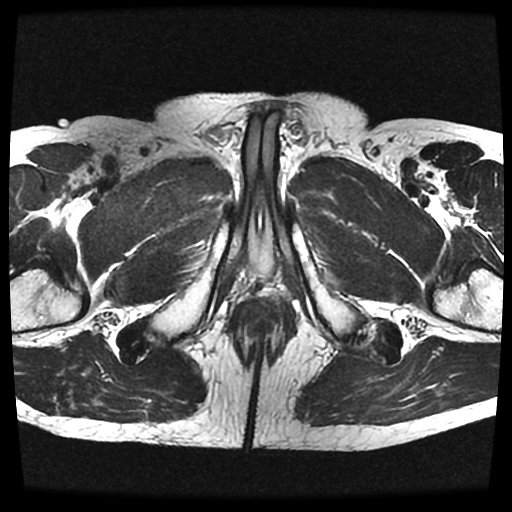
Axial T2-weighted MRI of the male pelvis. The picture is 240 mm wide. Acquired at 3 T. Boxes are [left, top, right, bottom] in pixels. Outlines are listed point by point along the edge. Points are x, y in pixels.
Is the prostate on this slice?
The prostate is not on this slice. The slice is inferior to the prostate apex.